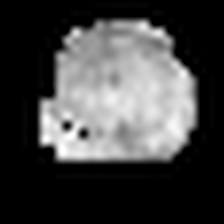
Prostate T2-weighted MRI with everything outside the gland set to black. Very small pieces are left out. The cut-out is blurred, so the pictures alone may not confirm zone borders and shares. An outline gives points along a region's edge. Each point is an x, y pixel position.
Picture 1. Position of the central gland: outline 104,17 174,35 165,132 89,140 54,113 62,36.
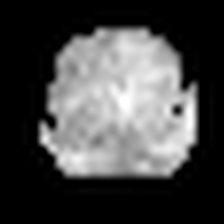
Picture 2. The central gland is at outline 103,27 147,28 181,55 182,99 162,146 107,155 55,134 55,55.
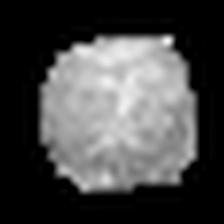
Picture 3. Position of the central gland: outline 101,36 170,37 188,63 196,103 162,160 90,168 41,135 40,90 57,55.
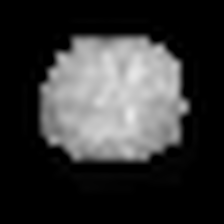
Picture 4. Position of the central gland: outline 79,35 147,36 181,62 181,111 154,146 75,146 41,113 40,86.
The prostate has its largest area on picture 3. The central gland accounts for about 75% of the outlined gland volume. The peripheral zone accounts for about 25% of the outlined gland volume.